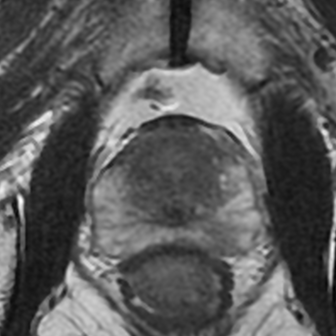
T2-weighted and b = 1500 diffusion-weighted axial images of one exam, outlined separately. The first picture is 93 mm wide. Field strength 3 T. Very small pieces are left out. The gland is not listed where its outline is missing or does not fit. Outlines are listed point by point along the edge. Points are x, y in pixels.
T2: lesion at outline (163, 127) (191, 127) (206, 134) (215, 148) (213, 170) (173, 189) (148, 189) (124, 177) (119, 158).
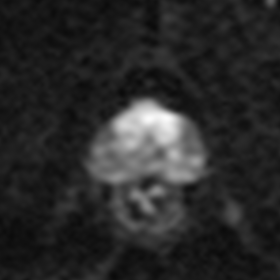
DWI: lesion at outline (155, 90) (173, 95) (187, 109) (188, 142) (169, 155) (121, 158) (109, 138) (113, 110) (134, 94).
The lesion outlined on T2 is in the anterior central gland on both sides of the midline and measures 26 x 17 mm. The lesion outlined on DWI is in the gland on both sides of the midline. It is mildly hypointense on T2 and markedly hyperintense on DWI.